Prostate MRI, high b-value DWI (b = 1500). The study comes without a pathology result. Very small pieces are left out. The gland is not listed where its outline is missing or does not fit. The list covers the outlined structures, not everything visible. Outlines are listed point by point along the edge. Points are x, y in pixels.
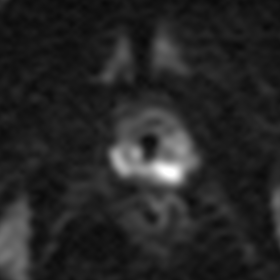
- The prostate gland is at outline 128,115 183,120 206,139 210,164 192,195 120,187 106,173 114,126.
- The lesion (left side of the gland, crossing the midline): outline 164,149 188,155 187,182 158,182 148,176 148,155. Relative to the tissue around it, it is markedly hyperintense.